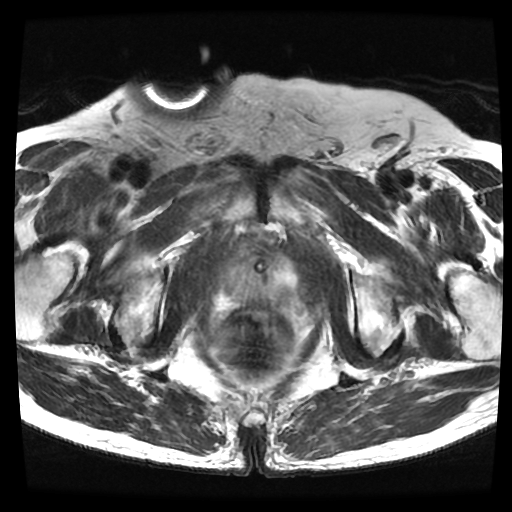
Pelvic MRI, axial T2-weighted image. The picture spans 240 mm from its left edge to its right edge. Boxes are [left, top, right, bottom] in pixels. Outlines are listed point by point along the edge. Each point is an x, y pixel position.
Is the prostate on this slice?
Yes.
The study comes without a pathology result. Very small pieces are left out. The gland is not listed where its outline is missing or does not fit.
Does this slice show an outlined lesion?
Yes, one.
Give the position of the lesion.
Outline 243,244 252,248 251,266 241,287 228,299 222,288 222,269 235,247.
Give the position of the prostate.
Outline 252,233 274,236 303,268 306,289 288,307 242,312 220,295 217,271 223,257.
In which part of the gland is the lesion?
In the right side of the gland.
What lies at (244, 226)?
The periprostatic adipose tissue.